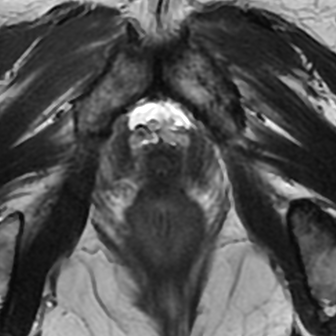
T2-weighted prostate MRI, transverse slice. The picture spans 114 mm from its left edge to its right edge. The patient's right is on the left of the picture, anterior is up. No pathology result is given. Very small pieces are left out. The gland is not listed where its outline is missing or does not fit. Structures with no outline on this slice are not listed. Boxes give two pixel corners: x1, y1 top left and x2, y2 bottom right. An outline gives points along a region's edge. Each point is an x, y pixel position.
{"level": "apex", "prostate": "box x1=121 y1=125 x2=204 y2=190", "periprostatic adipose tissue": "outline 144,97 180,99 196,117 196,124 193,126 140,125 128,127 128,113 131,106; anterior to the gland", "lesion": "none outlined"}